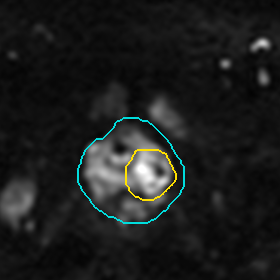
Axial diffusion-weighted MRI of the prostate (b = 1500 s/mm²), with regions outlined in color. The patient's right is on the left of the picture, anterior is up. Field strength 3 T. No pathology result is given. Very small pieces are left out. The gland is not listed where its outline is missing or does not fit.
- The cyan line outlines the prostate.
- The yellow line outlines a lesion in the left side of the gland.
The lesion is markedly hyperintense to the adjacent prostate tissue.